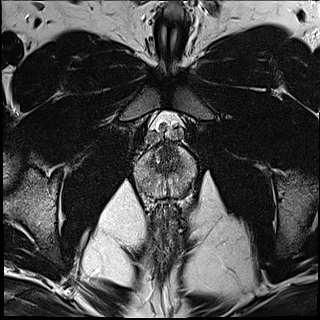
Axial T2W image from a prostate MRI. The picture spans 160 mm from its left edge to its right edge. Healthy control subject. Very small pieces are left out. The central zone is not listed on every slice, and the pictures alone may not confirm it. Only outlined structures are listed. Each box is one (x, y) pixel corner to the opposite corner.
Peripheral zone: right part box (134, 150) to (165, 199); left part box (170, 148) to (195, 195). Position of the transition zone: box (154, 148) to (179, 176). The anterior fibromuscular stroma is at box (155, 143) to (178, 147). On this slice the prostate is 30 mm wide and 28 mm front to back. The peripheral zone is hyperintense to the transition zone.